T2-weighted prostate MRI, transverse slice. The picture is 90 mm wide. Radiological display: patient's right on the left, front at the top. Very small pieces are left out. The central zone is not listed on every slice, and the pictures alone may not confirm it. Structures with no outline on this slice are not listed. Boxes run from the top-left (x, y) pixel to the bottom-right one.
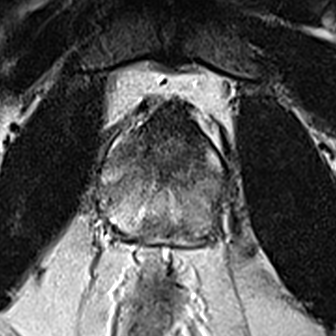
- Peripheral zone (PZ): right part box (102, 129) to (158, 235); left part box (178, 152) to (221, 234).
- The transition zone (TZ) is at box (141, 136) to (206, 194).
- Position of the anterior fibromuscular stroma: box (146, 120) to (204, 140).
- The peripheral zone is hyperintense to the transition zone.